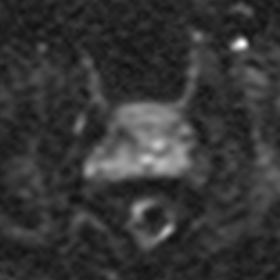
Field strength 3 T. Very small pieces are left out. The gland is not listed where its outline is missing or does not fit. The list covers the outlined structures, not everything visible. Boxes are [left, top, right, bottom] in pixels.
- Prostate MRI, high b-value DWI (b = 1500).
- Position of the prostate gland: box [72, 89, 212, 186].
- No lesion is outlined on this slice.